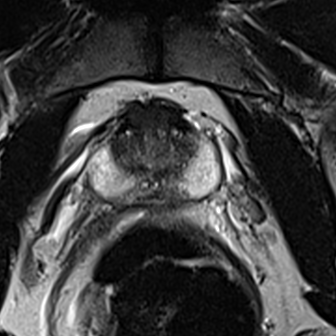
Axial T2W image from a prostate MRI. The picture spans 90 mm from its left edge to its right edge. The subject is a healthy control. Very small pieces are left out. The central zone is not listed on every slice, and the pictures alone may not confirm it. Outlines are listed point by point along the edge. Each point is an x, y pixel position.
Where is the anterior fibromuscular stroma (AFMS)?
Outline (157, 113) (179, 116) (193, 122) (196, 129) (159, 127) (154, 124) (122, 126) (128, 118) (137, 114).
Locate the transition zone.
Outline (131, 126) (192, 129) (202, 152) (181, 179) (166, 170) (130, 176) (115, 161) (113, 137).
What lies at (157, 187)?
The central zone.
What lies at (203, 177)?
The peripheral zone.